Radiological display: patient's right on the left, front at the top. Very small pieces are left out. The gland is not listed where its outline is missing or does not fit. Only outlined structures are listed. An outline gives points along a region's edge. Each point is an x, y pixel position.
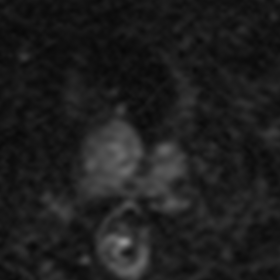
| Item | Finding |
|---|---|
| Study | Prostate MRI, high b-value DWI (b = 1500) |
| Prostate gland | outline 112,118 134,122 148,139 171,139 189,150 193,178 185,200 167,207 143,197 81,199 77,164 84,140 94,126 |
| Lesion | none outlined |